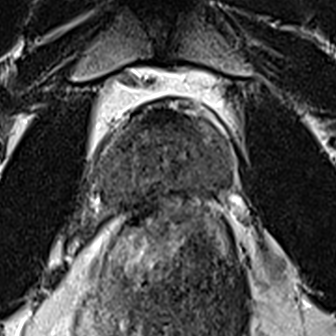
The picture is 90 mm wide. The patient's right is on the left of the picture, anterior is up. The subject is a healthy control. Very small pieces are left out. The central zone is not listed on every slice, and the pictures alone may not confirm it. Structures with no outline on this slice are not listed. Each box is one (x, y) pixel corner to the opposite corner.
Findings: T2-weighted prostate MRI, transverse slice. Peripheral zone: right part box (100, 119) to (143, 204); left part box (188, 116) to (231, 193). The transition zone (TZ) is at box (141, 124) to (195, 176). The central zone is at box (143, 176) to (191, 199). Anterior fibromuscular stroma: box (141, 109) to (187, 124).